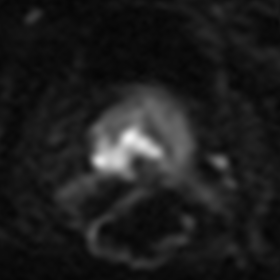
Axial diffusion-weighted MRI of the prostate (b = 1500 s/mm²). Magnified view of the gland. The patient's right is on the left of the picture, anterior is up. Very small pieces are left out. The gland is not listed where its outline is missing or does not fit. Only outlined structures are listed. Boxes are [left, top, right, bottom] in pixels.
Position of the prostate: box [81, 75, 202, 192]. The lesion (right posterior gland): box [89, 122, 163, 180]. It occupies about 25% of the gland on this slice. It is markedly hyperintense to the adjacent prostate tissue.